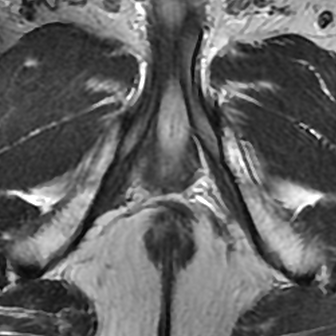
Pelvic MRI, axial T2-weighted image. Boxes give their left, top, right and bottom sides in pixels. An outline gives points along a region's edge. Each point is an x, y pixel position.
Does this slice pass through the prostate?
No. The slice lies below the apex of the gland.